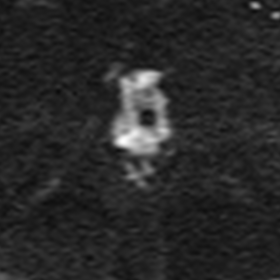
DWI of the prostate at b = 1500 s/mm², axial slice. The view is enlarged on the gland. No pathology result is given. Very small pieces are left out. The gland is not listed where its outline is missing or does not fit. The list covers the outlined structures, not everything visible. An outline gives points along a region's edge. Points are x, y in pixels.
The prostate gland is at outline 138,62 160,66 169,75 177,99 173,158 148,172 114,168 100,150 110,80 118,69. This slice has no outlined lesion.